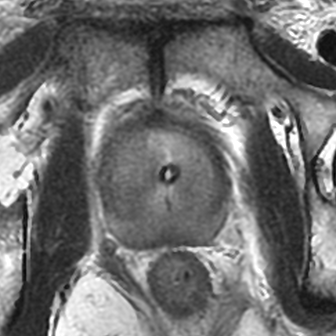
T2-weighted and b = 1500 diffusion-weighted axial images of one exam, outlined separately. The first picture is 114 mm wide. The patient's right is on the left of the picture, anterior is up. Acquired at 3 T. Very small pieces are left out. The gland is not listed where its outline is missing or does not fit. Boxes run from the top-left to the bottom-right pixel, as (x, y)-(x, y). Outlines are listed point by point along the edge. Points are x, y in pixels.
T2: lesion at outline (224, 199) (232, 201) (231, 214) (218, 238) (212, 242) (199, 245) (166, 245) (139, 252) (130, 249) (124, 241) (126, 231) (141, 220) (188, 220) (200, 217) (216, 208).
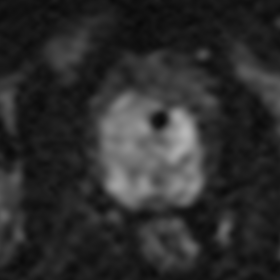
DWI: lesion at box (164, 104)-(201, 166).
The lesion outlined on T2 is in the posterior peripheral zone on both sides of the midline and measures 39 x 14 mm. The lesion outlined on DWI is in the left side of the gland.